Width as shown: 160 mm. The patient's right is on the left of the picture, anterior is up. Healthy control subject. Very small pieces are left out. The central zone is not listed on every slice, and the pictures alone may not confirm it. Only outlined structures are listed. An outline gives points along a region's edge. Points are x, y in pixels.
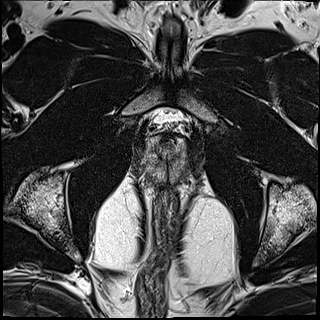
- T2-weighted prostate MRI, transverse slice.
- The peripheral zone lies on both sides: on the right at outline (154, 137) (158, 137) (159, 139) (159, 146) (156, 149) (155, 160) (166, 168) (165, 180) (158, 183) (153, 182) (146, 169) (146, 154); on the left at outline (178, 140) (182, 140) (186, 145) (186, 165) (180, 175) (179, 181) (175, 181) (170, 175) (170, 168) (177, 163) (181, 155) (181, 147).
- The transition zone is at outline (168, 141) (179, 145) (180, 157) (174, 163) (165, 164) (159, 162) (155, 155) (158, 146).
- Anterior fibromuscular stroma (AFMS): outline (165, 135) (173, 135) (177, 138) (177, 141) (161, 142) (161, 138).
- The peripheral zone is hyperintense to the transition zone.